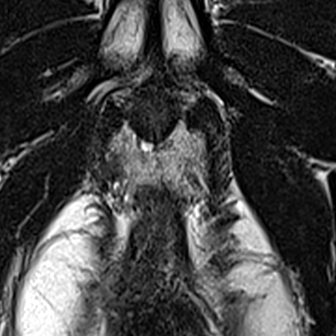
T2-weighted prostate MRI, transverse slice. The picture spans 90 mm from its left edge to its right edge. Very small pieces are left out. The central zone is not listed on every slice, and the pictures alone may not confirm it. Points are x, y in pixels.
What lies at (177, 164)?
The peripheral zone.